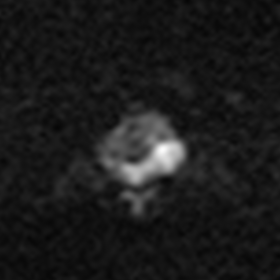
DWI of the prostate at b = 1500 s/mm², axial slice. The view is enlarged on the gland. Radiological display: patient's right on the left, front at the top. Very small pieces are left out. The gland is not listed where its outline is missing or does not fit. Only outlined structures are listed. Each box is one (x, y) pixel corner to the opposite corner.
Prostate: box (94, 104) to (204, 199). The lesion lies in the posterior gland on both sides of the midline: box (112, 137) to (193, 185). It occupies about 35% of the gland on this slice. Relative to the tissue around it, it is markedly hyperintense.